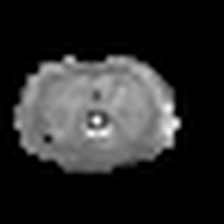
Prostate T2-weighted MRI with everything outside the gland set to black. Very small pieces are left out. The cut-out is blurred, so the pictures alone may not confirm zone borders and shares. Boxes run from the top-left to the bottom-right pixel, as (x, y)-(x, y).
Picture 1. Central gland: box (39, 62)-(149, 148).
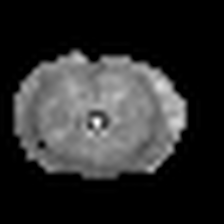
Picture 2. The central gland is at box (39, 62)-(162, 173).
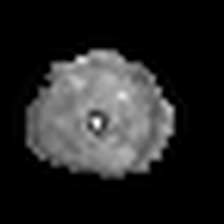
Picture 3. Central gland: box (39, 50)-(156, 173).
Summary: The prostate has its largest area on picture 2. About 65% of the outlined gland is central gland. The peripheral zone accounts for about 35% of the outlined gland volume.